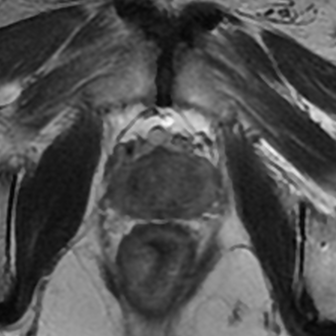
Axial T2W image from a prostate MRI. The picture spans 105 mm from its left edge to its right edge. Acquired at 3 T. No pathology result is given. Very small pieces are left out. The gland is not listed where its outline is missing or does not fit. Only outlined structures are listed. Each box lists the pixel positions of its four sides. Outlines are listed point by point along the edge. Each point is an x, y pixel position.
The slice passes through the prostate at the mid-gland. Position of the prostate: box left=105, top=132, right=226, bottom=226. Position of the central gland: box left=126, top=144, right=211, bottom=208. Periprostatic fat: outline (157, 107) (188, 108) (202, 113) (219, 137) (219, 166) (204, 159) (196, 144) (180, 134) (155, 132) (145, 141) (114, 143) (114, 135) (123, 125) (145, 110). It lies anterior to the gland, on both sides of the midline, more on the left. The lesion (right anterior gland): box left=124, top=144, right=139, bottom=161. Size on this slice: 6 x 5 mm. The central gland makes up about 45% of the gland's cross-section.